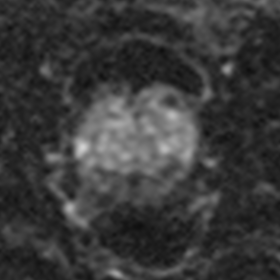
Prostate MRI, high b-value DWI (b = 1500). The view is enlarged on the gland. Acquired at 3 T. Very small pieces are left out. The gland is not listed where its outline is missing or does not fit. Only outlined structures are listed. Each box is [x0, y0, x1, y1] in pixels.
Prostate: box [69, 77, 202, 208]. No lesion is outlined on this slice.